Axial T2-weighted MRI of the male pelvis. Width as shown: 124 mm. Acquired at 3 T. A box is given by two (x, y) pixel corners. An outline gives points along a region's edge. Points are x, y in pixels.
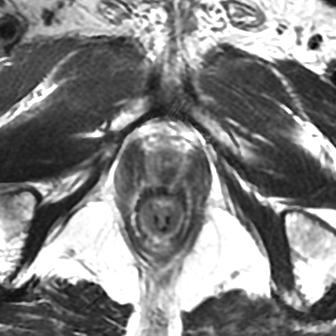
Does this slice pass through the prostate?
No. The slice is inferior to the prostate apex.